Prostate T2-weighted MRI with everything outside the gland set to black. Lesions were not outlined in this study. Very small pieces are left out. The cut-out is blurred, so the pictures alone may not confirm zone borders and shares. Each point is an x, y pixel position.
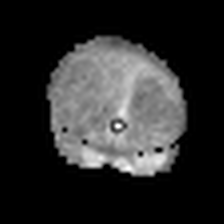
Picture 1. Position of the peripheral zone (PZ): (76, 152).
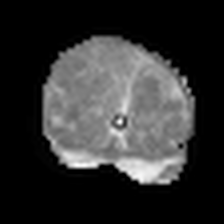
Picture 2. Peripheral zone (PZ): (145, 169).
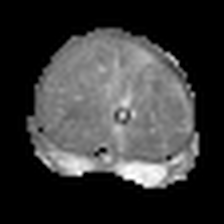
Picture 3. Position of the peripheral zone (PZ): (65, 161).
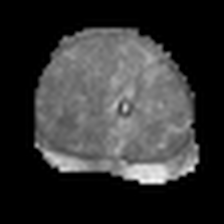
Picture 4. The peripheral zone (PZ) is at (184, 161).
About 80% of the outlined gland is central gland.